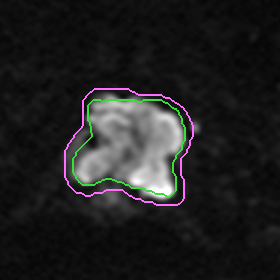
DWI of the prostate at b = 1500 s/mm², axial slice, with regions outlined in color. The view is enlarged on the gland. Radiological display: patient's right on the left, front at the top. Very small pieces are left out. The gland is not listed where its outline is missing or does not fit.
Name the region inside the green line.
A lesion in the gland on both sides of the midline.
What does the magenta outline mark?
The prostate gland.